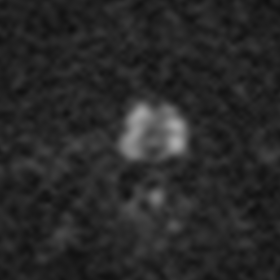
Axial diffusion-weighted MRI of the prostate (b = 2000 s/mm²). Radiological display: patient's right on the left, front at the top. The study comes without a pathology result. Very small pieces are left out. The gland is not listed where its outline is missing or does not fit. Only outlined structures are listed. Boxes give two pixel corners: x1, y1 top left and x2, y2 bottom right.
{"prostate": "box x1=104 y1=85 x2=209 y2=172", "lesion": "gland on both sides of the midline; box x1=121 y1=94 x2=195 y2=164; about 50% of the gland's cross-section"}